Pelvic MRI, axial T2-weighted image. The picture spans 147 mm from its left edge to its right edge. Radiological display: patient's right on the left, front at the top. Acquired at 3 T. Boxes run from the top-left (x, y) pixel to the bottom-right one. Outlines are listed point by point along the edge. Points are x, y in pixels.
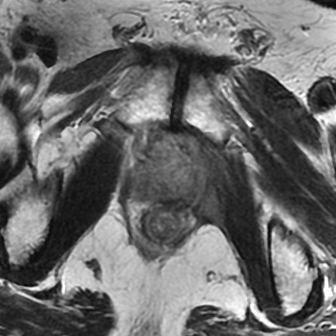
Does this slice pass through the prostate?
Yes.
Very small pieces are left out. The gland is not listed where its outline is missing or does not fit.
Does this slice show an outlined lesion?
Yes, one.
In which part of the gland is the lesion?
In the left side of the gland.
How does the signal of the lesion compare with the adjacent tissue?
Mildly hypointense.
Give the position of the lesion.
Outline 189,137 205,142 214,155 226,203 223,221 213,221 198,213 183,200 193,170 187,149.
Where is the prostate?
Outline 159,128 192,130 216,142 231,191 225,227 208,227 184,210 122,198 127,165 142,142.